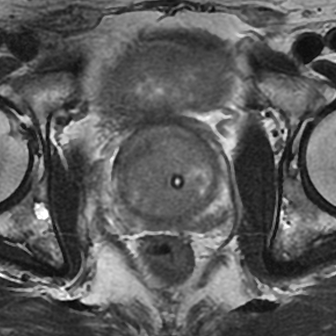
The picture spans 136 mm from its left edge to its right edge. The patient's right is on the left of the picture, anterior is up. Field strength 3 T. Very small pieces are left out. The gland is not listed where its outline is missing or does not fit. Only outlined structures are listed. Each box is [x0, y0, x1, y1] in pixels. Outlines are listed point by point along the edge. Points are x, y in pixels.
{"study": "Axial T2W image from a prostate MRI", "prostate gland": "box [98, 114, 239, 238]", "central gland": "box [117, 122, 220, 222]", "periprostatic fat": "outline 91,112 101,113 109,120 110,137 96,160 94,188 94,207 103,236 85,242 82,239 80,190 73,170 60,151 59,137 71,122; outline 230,103 248,111 246,145 233,161 228,157 224,138 215,125 204,118 205,113; on both sides of the gland", "lesion": "central gland on both sides of the midline, in 2 parts on this slice; box [133, 148, 169, 181]; box [162, 188, 200, 216]", "gland size": "57 x 50 mm (transverse x anteroposterior)", "central gland share": "about 60% of the gland's area"}